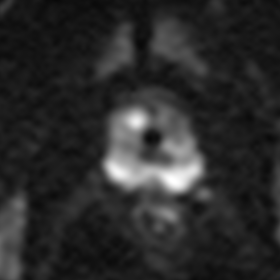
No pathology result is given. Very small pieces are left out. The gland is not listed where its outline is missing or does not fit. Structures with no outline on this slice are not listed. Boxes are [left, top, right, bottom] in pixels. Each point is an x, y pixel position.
DWI of the prostate at b = 1500 s/mm², axial slice. Position of the prostate: box [102, 96, 209, 195]. The lesion lies in the left posterior gland, crossing the midline: (174, 171). Relative to the tissue around it, it is markedly hyperintense.